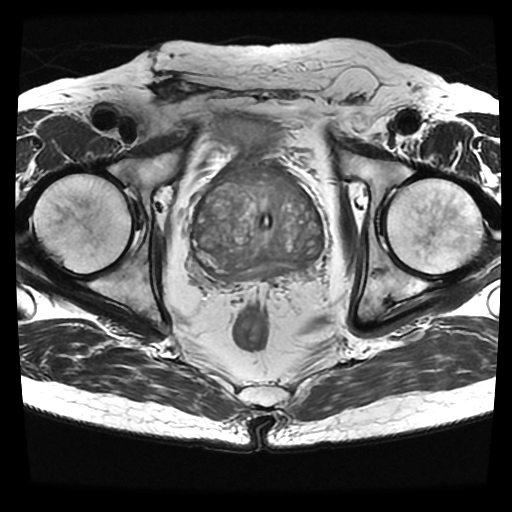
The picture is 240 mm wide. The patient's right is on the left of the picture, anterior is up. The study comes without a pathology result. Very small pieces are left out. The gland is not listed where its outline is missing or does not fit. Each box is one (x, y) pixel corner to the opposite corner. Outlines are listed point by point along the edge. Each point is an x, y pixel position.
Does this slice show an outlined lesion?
No.
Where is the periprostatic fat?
Outline 200,134 213,134 237,144 238,150 234,159 210,178 190,211 182,253 192,273 211,289 192,318 177,321 168,309 163,292 164,251 170,216 184,180 187,155 192,142; outline 308,128 325,131 330,139 344,199 345,257 351,277 343,297 334,301 328,301 325,289 327,262 334,252 331,213 318,188 282,156 283,144.
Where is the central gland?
Box (194, 170) to (324, 277).
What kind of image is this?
T2-weighted prostate MRI, transverse slice.
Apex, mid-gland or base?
Mid-gland.
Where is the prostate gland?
Box (186, 158) to (332, 288).